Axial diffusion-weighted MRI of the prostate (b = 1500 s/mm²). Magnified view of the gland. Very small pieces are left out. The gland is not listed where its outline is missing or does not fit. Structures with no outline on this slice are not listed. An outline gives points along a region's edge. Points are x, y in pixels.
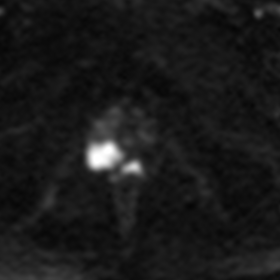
{"prostate gland": "outline 112,98 138,98 150,107 160,124 160,162 147,179 130,186 80,183 69,164 69,144 84,116", "lesion": "right posterior gland; outline 100,134 119,134 126,144 126,167 117,176 93,177 78,164 81,144; about 25% of the gland's cross-section; markedly hyperintense to the adjacent tissue"}